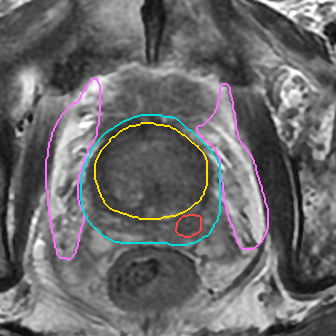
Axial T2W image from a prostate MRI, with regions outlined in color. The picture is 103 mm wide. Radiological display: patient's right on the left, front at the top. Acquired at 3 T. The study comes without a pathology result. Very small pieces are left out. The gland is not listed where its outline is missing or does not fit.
{"yellow": "central gland", "magenta": "periprostatic adipose tissue", "cyan": "prostate", "red": "a lesion in the left posterior gland"}